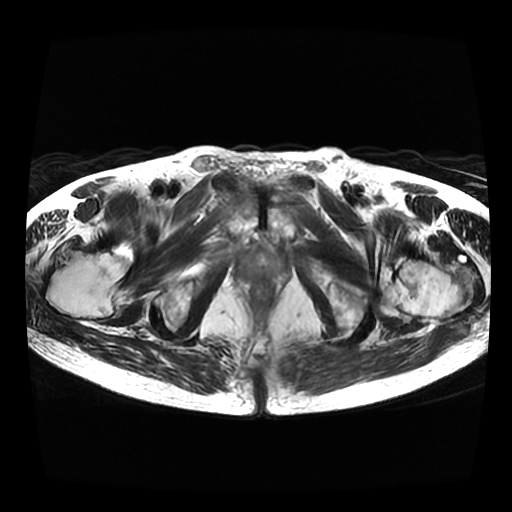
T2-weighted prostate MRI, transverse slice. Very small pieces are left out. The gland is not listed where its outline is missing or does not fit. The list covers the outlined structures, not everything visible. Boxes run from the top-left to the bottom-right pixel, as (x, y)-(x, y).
Position of the prostate gland: box (230, 239)-(287, 288). The lesion lies in the right side of the gland: box (237, 254)-(263, 284). It occupies about 25% of the gland on this slice.